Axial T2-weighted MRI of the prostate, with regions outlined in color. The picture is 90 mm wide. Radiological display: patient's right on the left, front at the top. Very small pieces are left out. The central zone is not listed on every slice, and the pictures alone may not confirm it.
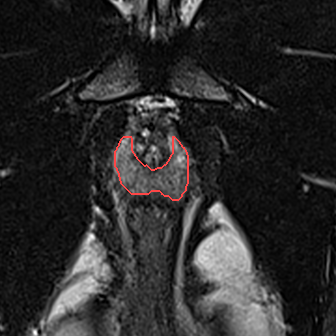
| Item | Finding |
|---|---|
| Red | peripheral zone (PZ) |